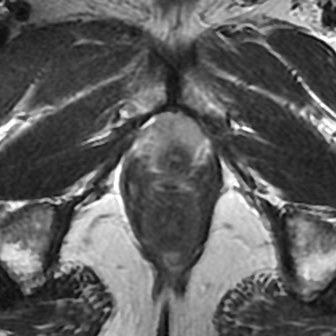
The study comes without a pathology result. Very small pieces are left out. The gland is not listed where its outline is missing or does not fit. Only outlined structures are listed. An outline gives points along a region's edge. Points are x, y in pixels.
Axial T2-weighted MRI of the prostate. Level: apex. Prostate: outline 177,108 195,112 213,143 207,171 187,180 154,173 137,157 141,127. The lesion (left anterior gland, crossing the midline): outline 186,113 195,118 206,133 202,150 184,148 165,135 169,118. It occupies about 25% of the gland on this slice.